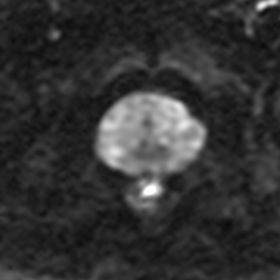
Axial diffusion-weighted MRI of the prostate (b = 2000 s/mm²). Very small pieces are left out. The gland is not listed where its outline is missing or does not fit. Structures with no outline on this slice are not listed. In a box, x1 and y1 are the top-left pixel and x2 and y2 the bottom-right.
Position of the prostate: box x1=93 y1=89 x2=208 y2=176. The lesion is in the gland on both sides of the midline, at box x1=105 y1=95 x2=199 y2=166. It occupies about 60% of the gland on this slice.